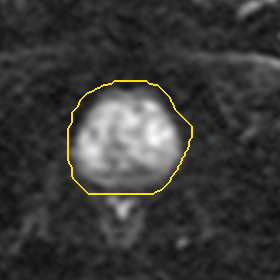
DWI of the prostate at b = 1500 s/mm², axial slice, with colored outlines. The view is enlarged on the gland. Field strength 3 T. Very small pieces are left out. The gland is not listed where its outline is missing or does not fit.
- Yellow: the prostate.